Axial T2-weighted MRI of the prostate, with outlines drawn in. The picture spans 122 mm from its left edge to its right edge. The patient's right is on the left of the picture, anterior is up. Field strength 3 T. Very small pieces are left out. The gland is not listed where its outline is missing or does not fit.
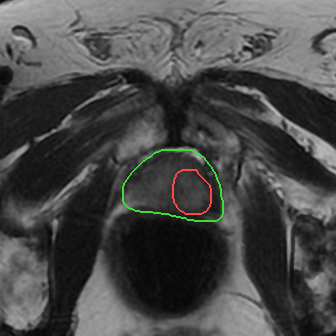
Outlines: Green: the prostate gland. Red: a lesion in the left side of the gland.